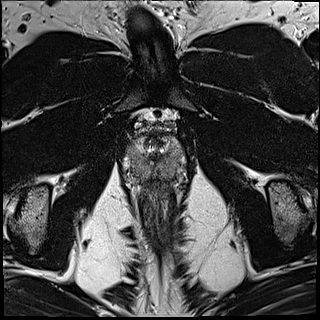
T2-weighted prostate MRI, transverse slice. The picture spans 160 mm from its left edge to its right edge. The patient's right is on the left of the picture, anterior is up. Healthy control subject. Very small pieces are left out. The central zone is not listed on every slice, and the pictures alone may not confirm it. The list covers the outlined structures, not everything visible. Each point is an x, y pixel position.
Findings: The peripheral zone lies on both sides: on the right at (134, 157); on the left at (176, 163). Transition zone (TZ): (156, 152). Position of the anterior fibromuscular stroma: (155, 137). About 25% of the gland's area here is transition zone. The peripheral zone is hyperintense to the transition zone.